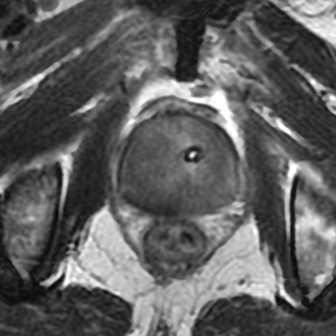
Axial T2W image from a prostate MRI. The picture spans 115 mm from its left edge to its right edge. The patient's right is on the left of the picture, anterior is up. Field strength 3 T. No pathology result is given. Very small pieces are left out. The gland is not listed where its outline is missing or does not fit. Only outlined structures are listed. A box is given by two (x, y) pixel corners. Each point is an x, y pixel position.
The slice passes through the prostate at the mid-gland. The prostate is at box (122, 108)-(243, 220). The periprostatic adipose tissue is at (157, 94). It lies anterior to and on both sides of the gland. In the midline the fat in front of the gland is 13 mm thick. This slice has no outlined lesion. On this slice the prostate is 41 mm wide and 38 mm front to back.